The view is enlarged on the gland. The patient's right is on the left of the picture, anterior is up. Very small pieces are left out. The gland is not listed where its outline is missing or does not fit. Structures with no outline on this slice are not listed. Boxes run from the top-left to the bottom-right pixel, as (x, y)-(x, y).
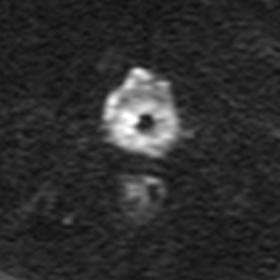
Axial diffusion-weighted MRI of the prostate (b = 1500 s/mm²). Prostate gland: box (97, 59)-(190, 169). This slice has no outlined lesion.